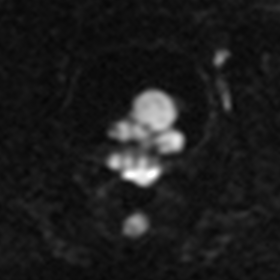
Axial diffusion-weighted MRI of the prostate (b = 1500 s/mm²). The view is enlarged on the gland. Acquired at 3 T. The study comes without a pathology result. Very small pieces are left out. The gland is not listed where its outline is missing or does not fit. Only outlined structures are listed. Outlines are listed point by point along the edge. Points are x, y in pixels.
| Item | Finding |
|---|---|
| Prostate gland | outline 145,83 167,86 179,95 180,122 188,125 192,134 191,151 180,159 179,181 164,193 121,190 99,170 99,157 105,152 103,125 120,110 132,90 |
| Lesion | gland on both sides of the midline, in 2 parts on this slice; outline 145,83 167,86 179,95 180,122 188,125 192,134 188,154 166,157 140,148 115,148 103,139 103,125 120,110 132,90; outline 125,163 160,163 167,167 168,179 152,187 133,187 120,177; about 75% of the gland's cross-section |